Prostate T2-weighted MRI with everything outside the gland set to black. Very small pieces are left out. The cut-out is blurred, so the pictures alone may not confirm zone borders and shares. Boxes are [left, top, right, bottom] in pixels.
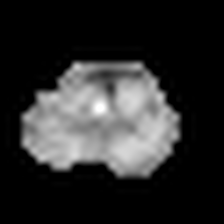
Picture 1. Central gland: box [53, 62, 158, 134].
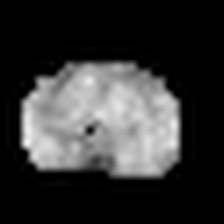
Picture 2. Position of the central gland: box [51, 62, 151, 134].
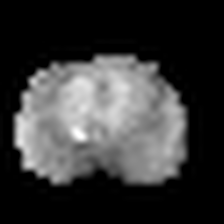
Picture 3. The central gland is at box [51, 55, 165, 149].
Summary: The prostate has its largest area on picture 3. The central gland accounts for about 45% of the outlined gland volume.